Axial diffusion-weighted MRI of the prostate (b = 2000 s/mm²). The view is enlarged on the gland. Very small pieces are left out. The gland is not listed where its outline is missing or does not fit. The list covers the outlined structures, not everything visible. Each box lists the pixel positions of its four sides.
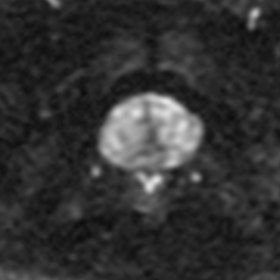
The prostate is at box left=93, top=83, right=208, bottom=170. No lesion is outlined on this slice.